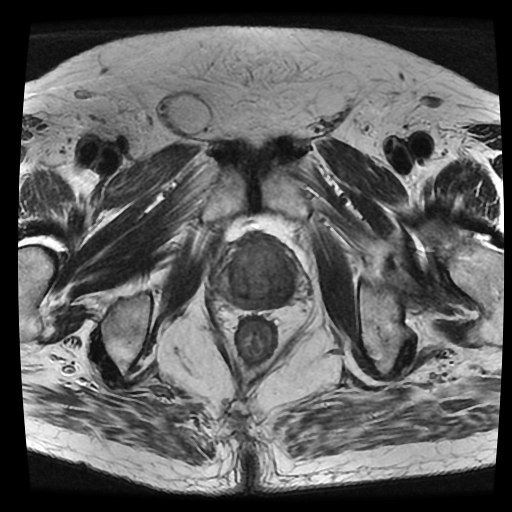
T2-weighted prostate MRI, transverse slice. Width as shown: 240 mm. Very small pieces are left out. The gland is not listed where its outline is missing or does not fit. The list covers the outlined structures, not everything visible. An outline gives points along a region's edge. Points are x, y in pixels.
- Level: mid-gland.
- The prostate gland is at outline 249,229 278,235 302,257 313,280 308,301 266,314 231,309 214,296 207,278 216,253.
- Periprostatic fat: outline 244,209 246,211 278,209 303,220 309,229 316,250 319,266 318,288 298,248 292,242 262,230 250,230 222,244 216,251 204,279 201,278 201,260 210,236 228,215. It is outlined anterior to and on both sides of the prostate. Anterior midline fat thickness: 9 mm.
- The lesion (posterior gland on both sides of the midline, in 2 parts on this slice): outline 234,261 246,267 251,283 250,299 243,303 236,302 228,289 228,268; outline 282,263 292,267 298,290 289,304 272,310 267,304 267,288 273,273. It takes up about 30% of the gland's cross-section. It is hypointense to the adjacent prostate tissue.
- On this slice the prostate is 49 mm wide and 39 mm front to back.